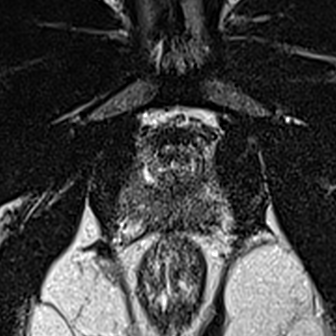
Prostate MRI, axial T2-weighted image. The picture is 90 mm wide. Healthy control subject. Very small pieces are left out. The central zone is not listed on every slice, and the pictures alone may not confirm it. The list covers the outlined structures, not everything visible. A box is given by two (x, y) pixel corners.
Findings: Position of the peripheral zone (PZ): box (130, 168)-(216, 226).